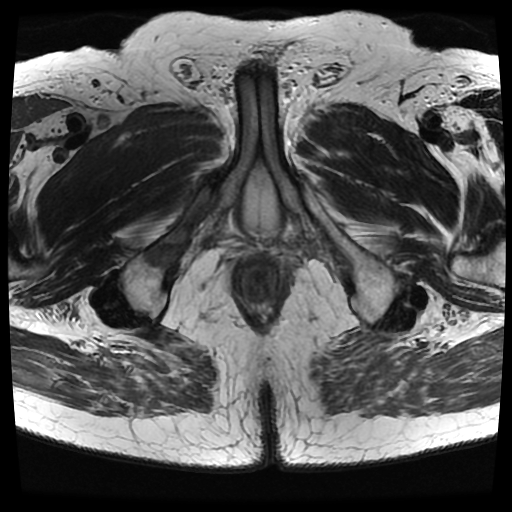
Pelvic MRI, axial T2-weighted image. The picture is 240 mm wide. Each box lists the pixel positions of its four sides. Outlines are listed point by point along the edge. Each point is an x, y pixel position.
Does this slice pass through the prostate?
The prostate is not on this slice. The slice lies below the apex of the gland.